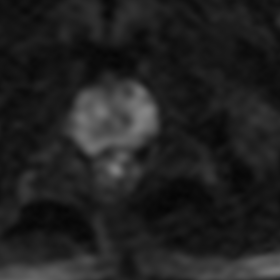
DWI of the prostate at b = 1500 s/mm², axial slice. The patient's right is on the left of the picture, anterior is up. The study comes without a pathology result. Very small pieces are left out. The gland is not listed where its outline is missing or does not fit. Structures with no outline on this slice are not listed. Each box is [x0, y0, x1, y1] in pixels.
Prostate gland: box [57, 69, 166, 162]. The lesion lies in the left side of the gland: box [112, 81, 158, 147]. It occupies about 30% of the gland on this slice.